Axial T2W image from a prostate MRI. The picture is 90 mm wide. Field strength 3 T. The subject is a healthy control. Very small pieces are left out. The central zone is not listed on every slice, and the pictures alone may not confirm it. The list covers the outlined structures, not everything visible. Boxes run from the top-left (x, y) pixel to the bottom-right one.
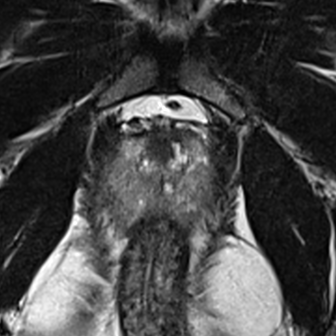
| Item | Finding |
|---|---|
| Peripheral zone | right box (109, 140) to (154, 219); left box (172, 135) to (213, 217) |
| Transition zone | box (141, 140) to (185, 187) |
| Anterior fibromuscular stroma (AFMS) | box (138, 131) to (182, 142) |
| Gland size | 28 x 24 mm (transverse x anteroposterior) |
| Transition zone share | about 25% of the gland's area |